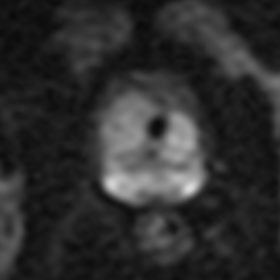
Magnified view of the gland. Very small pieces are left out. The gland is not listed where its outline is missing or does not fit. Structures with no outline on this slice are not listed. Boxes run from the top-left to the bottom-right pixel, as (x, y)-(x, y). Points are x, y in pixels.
Prostate MRI, high b-value DWI (b = 1500). Prostate gland: box (94, 75)-(218, 211). The lesion lies in the left posterior gland: (188, 178). Relative to the tissue around it, it is hyperintense.